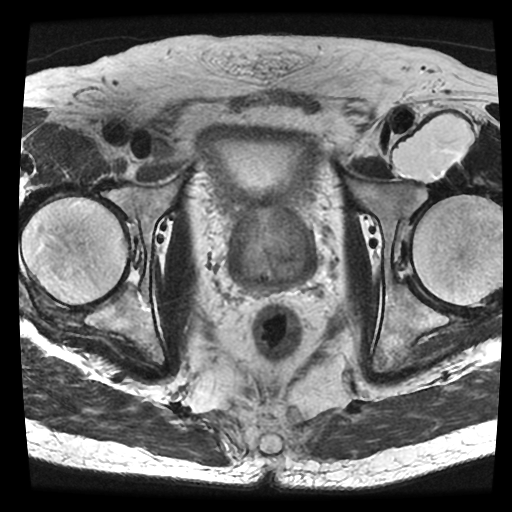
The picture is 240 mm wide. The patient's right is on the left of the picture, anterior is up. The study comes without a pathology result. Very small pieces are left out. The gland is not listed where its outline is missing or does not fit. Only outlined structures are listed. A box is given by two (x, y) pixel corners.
Prostate MRI, axial T2-weighted image. The prostate gland is at box (226, 205)-(316, 293). This slice has no outlined lesion. The gland measures 42 mm transverse by 41 mm anteroposterior on this slice.